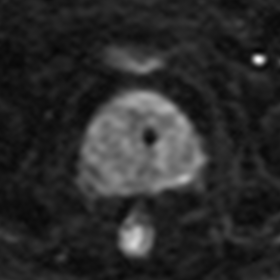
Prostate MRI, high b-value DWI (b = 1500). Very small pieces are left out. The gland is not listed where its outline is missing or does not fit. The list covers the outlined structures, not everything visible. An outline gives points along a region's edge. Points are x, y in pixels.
{"prostate": "outline (124, 84) (161, 88) (195, 109) (205, 132) (202, 167) (182, 190) (141, 193) (81, 177) (78, 141) (84, 123) (100, 100)", "lesion": "none outlined"}